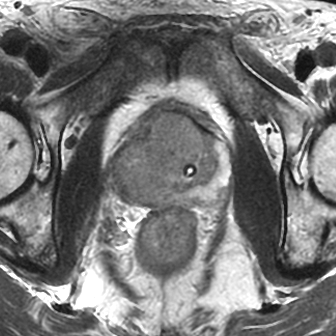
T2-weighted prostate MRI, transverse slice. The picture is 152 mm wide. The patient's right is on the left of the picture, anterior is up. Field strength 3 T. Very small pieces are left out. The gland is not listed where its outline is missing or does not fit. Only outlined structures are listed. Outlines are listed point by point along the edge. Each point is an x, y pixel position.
- The slice passes through the prostate at the mid-gland.
- Position of the prostate: outline 161,111 187,114 200,131 228,149 231,181 214,199 142,207 113,189 110,166 115,155.
- Position of the periprostatic fat: outline 189,77 204,78 228,106 233,119 231,142 190,102 182,99 166,99 149,109 125,130 102,165 102,140 108,121 117,106 145,81 154,80 164,85. It is outlined anterior to and on both sides of the prostate. Anterior midline fat thickness: 8 mm. Fat-to-gland area ratio on this slice: about 0.5.
- The lesion is in the gland on both sides of the midline, at outline 160,114 184,115 213,141 215,170 198,184 201,169 187,164 184,178 195,184 192,190 136,204 114,185 112,165. It measures 48 x 37 mm. It takes up about 75% of the gland's cross-section.